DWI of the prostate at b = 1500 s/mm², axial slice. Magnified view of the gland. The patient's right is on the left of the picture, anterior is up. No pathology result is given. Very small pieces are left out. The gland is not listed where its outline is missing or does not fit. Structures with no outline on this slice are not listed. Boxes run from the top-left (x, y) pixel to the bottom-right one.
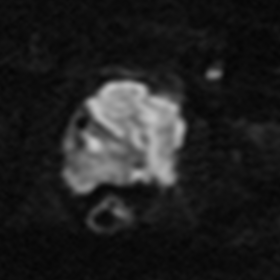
{"prostate": "box (60, 72) to (189, 195)", "lesion": "left side of the gland, crossing the midline; box (84, 78) to (183, 180); about 50% of the gland's cross-section; hyperintense to the adjacent tissue"}